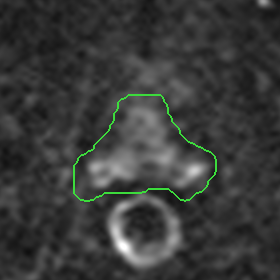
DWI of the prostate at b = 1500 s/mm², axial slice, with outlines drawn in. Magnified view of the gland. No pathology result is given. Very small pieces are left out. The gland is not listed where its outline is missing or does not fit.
- Green: the prostate gland.